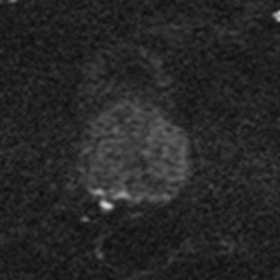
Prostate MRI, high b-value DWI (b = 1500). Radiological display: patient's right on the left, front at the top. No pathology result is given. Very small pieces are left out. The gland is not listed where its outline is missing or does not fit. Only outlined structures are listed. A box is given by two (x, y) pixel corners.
Findings: The prostate gland is at box (62, 93)-(188, 225). The lesion lies in the right posterior gland, crossing the midline: box (82, 186)-(141, 213). It is hyperintense to the adjacent prostate tissue.